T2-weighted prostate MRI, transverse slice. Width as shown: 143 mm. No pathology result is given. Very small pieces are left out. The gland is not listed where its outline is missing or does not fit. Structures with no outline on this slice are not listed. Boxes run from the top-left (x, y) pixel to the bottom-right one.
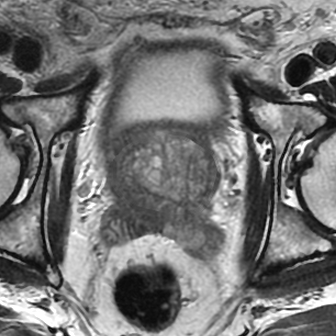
- The slice passes through the prostate at the base.
- Prostate: box (112, 133) to (218, 216).
- This slice has no outlined lesion.
- On this slice the prostate is 45 mm wide and 35 mm front to back.